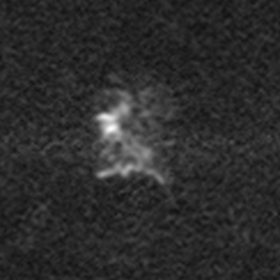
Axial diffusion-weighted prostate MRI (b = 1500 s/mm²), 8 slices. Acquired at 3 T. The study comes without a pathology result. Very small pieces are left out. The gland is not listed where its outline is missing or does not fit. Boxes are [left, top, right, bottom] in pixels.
Picture 1. Prostate gland: box [85, 85, 188, 181]. The lesion lies in the right side of the gland: box [96, 94, 140, 154].
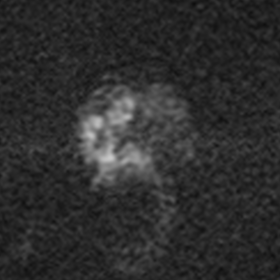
Picture 2. Position of the prostate gland: box [76, 80, 195, 186]. The lesion (right side of the gland): box [83, 92, 156, 177].
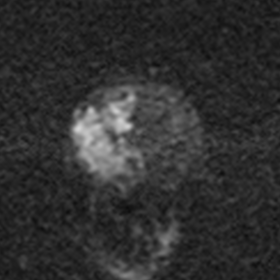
Picture 3. The prostate gland is at box [64, 80, 200, 195]. The lesion lies in the right side of the gland: box [71, 92, 145, 179].
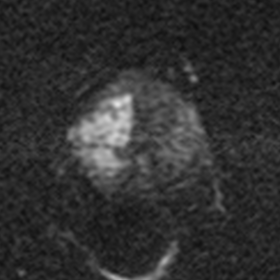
Picture 4. Prostate gland: box [67, 71, 200, 200]. The lesion (right side of the gland): box [76, 90, 138, 174].
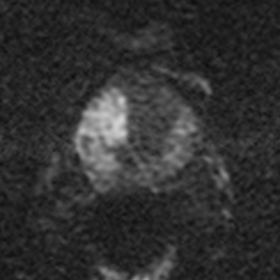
Picture 5. The prostate gland is at box [69, 67, 204, 197]. The lesion (right side of the gland): box [76, 85, 135, 149].
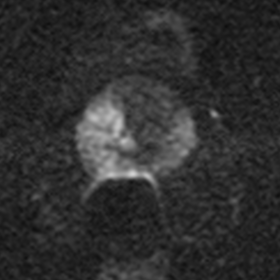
Picture 6. The prostate gland is at box [67, 73, 202, 184]. The lesion is in the right side of the gland, at box [80, 99, 135, 151].
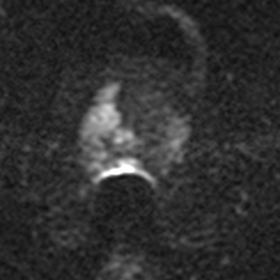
Picture 7. Prostate gland: box [73, 71, 195, 179]. The lesion lies in the right side of the gland: box [80, 85, 135, 165].
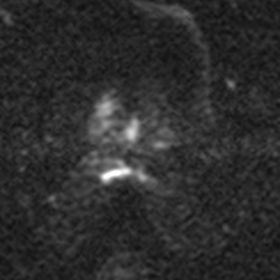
Picture 8. Position of the prostate gland: box [78, 83, 193, 161]. The lesion lies in the right side of the gland: box [85, 90, 145, 149].
The lesion is in the right side of the gland, on pictures 1 to 8; markedly hyperintense to the adjacent tissue on picture 3.